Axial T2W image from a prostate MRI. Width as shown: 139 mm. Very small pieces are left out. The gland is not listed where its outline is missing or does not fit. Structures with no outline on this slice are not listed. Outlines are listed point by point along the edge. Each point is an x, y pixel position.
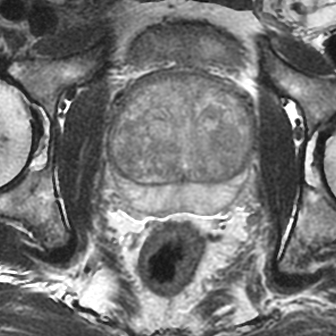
{"level": "mid-gland", "prostate": "outline (155, 67) (215, 72) (250, 96) (258, 166) (241, 198) (216, 215) (141, 216) (115, 202) (104, 167) (111, 107) (133, 75)", "central gland": "outline (164, 81) (209, 81) (241, 100) (251, 146) (232, 179) (142, 185) (117, 166) (112, 138) (120, 113) (144, 86)", "lesion": "none outlined", "central gland share": "about 60% of the gland's area"}